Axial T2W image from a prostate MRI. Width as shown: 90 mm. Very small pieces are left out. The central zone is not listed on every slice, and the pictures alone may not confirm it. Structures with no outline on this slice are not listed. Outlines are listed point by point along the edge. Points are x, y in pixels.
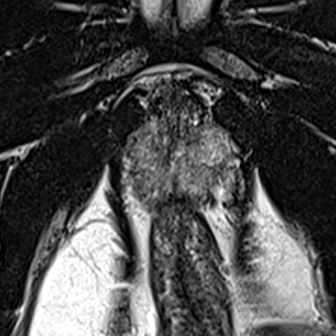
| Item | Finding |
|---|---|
| Peripheral zone | outline 212,126 228,139 228,177 219,195 179,195 170,201 154,204 135,191 123,157 137,134 146,127 157,130 165,153 181,157 197,147 |